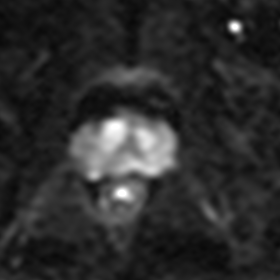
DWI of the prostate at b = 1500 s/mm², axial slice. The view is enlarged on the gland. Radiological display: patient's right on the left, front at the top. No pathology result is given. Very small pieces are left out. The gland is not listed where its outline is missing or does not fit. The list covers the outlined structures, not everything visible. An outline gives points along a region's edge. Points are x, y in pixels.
Position of the prostate: outline 122,100 181,115 188,129 188,170 153,186 72,186 56,170 60,129 99,104. No lesion is outlined on this slice.